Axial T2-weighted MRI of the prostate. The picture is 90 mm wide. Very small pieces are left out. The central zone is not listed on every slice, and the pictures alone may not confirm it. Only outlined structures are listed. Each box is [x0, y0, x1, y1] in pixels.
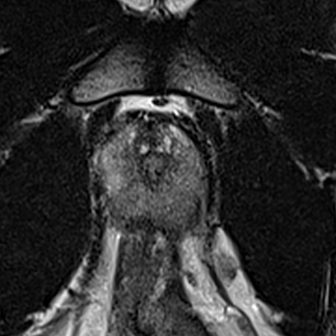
Peripheral zone (PZ): right part box [99, 125, 151, 219]; left part box [162, 126, 209, 223]. Position of the transition zone (TZ): box [133, 139, 179, 189]. Anterior fibromuscular stroma (AFMS): box [142, 123, 172, 138]. The gland measures 30 mm transverse by 28 mm anteroposterior on this slice. The transition zone makes up about 25% of the gland's cross-section.